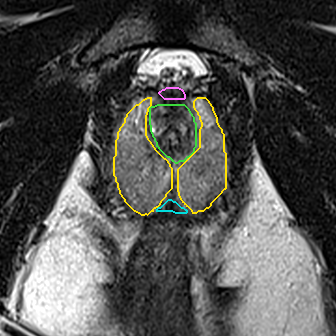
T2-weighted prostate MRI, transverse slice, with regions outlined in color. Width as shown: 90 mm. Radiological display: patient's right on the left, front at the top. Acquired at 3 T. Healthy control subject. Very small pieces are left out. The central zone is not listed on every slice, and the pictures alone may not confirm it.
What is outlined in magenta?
The anterior fibromuscular stroma (AFMS).
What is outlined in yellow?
The peripheral zone (PZ).
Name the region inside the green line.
The transition zone.
On this slice the prostate is 31 mm wide and 35 mm front to back. About 20% of the gland's area here is transition zone. The peripheral zone is hyperintense to the transition zone.